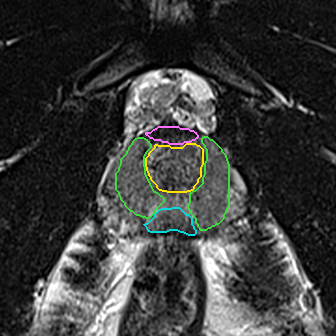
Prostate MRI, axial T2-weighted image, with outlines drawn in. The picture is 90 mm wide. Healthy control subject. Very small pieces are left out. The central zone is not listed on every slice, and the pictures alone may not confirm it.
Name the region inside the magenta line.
The anterior fibromuscular stroma (AFMS).
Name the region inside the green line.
The peripheral zone (PZ).
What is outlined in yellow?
The transition zone.